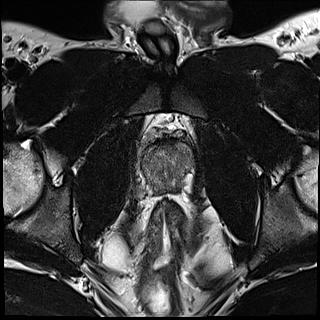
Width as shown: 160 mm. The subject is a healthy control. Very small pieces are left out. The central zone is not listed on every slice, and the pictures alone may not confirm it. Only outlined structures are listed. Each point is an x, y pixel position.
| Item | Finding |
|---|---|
| Study | Prostate MRI, axial T2-weighted image |
| Peripheral zone (PZ) | right (147, 157); left (188, 160) |
| Transition zone | (167, 163) |
| Anterior fibromuscular stroma | (166, 145) |
| Gland size | 26 x 22 mm (transverse x anteroposterior) |
| Transition zone share | about 40% of the gland's area |